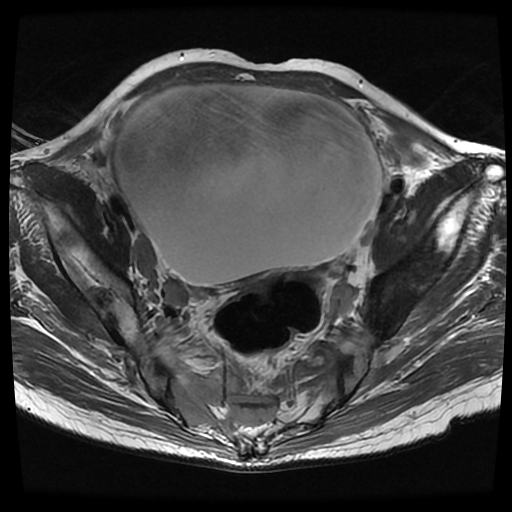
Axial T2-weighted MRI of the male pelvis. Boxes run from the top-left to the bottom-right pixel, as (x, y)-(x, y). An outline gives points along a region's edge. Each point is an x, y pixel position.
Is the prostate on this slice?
No. The slice is superior to the prostate base.